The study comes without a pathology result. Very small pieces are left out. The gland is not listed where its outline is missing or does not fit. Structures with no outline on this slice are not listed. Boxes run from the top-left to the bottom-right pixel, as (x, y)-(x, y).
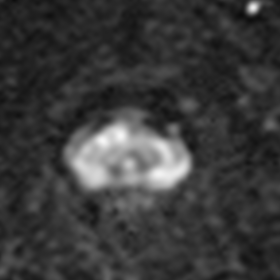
{"study": "Prostate MRI, high b-value DWI (b = 1500)", "prostate gland": "box (63, 107)-(203, 196)", "lesion": "none outlined"}